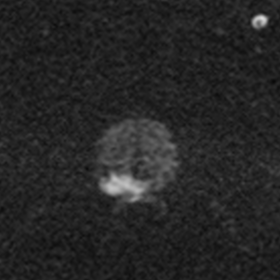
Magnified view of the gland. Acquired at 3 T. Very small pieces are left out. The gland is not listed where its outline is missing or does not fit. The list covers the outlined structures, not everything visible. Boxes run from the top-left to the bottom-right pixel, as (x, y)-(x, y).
{"study": "Prostate MRI, high b-value DWI (b = 1500)", "prostate gland": "box (90, 117)-(182, 208)", "lesion": "right posterior gland, crossing the midline; box (94, 164)-(165, 202); about 25% of the gland's cross-section; markedly hyperintense to the adjacent tissue"}